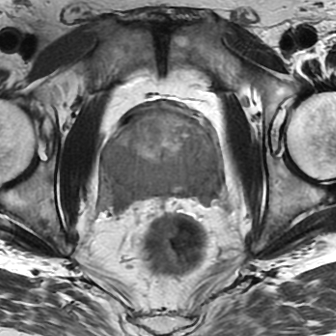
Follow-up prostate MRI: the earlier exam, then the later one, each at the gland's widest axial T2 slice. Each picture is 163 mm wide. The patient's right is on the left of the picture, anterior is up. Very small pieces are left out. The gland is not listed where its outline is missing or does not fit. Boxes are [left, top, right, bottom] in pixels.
Prostate: box [97, 99, 224, 209].
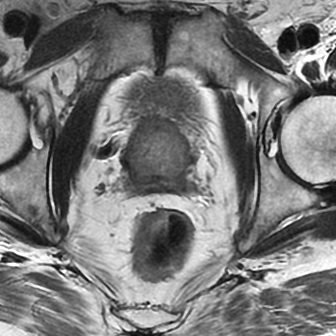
The prostate is at box [122, 114, 193, 195].
- The gland's cross-section has decreased from 61 x 53 mm to 35 x 39 mm (transverse x anteroposterior).